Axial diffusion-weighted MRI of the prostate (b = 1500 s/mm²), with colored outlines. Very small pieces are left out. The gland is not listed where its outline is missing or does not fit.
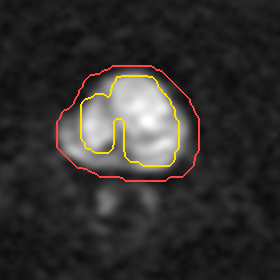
Outlines: Outlined in red: the prostate. Yellow: a lesion in the gland on both sides of the midline.